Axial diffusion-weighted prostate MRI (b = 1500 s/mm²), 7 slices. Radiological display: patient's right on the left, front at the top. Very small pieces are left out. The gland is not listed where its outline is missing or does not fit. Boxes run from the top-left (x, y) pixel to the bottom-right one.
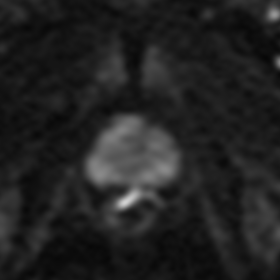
Picture 1. The prostate is at box (81, 102) to (179, 192).
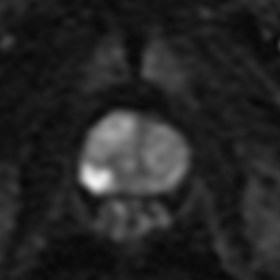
Picture 2. Prostate: box (77, 105) to (194, 200). Lesion 1 (right anterior gland): box (88, 113) to (137, 150). Lesion 2 lies in the right posterior gland: box (78, 156) to (119, 192).
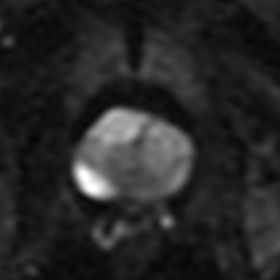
Picture 3. Prostate: box (66, 105) to (194, 207). Lesion 1 lies in the right anterior gland, crossing the midline: box (92, 113) to (149, 154). Lesion 2 (right posterior gland): box (73, 158) to (122, 200).
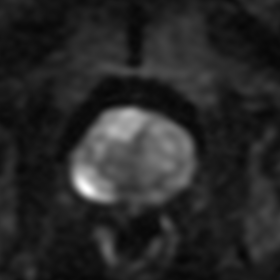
Picture 4. Prostate: box (66, 97) to (198, 215). Lesion 1 (right anterior gland, crossing the midline): box (92, 105) to (156, 150). Lesion 2 lies in the right posterior gland: box (73, 162) to (119, 203).
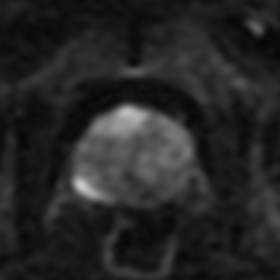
Picture 5. Prostate: box (66, 97) to (202, 207). Lesion 1 (right anterior gland, crossing the midline): box (85, 105) to (153, 143).
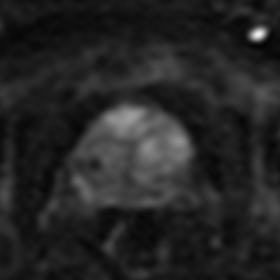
Picture 6. Position of the prostate: box (62, 94) to (202, 211). Lesion 1 (anterior gland on both sides of the midline): box (96, 97) to (168, 154).
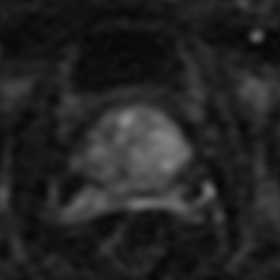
Picture 7. Position of the prostate: box (66, 94) to (194, 203).
{"lesion 1": "right anterior gland, crossing the midline; pictures 2 to 6, largest on picture 6; hyperintense to the adjacent tissue on picture 6", "lesion 2": "right posterior gland; pictures 2 to 4; markedly hyperintense to the adjacent tissue on picture 3"}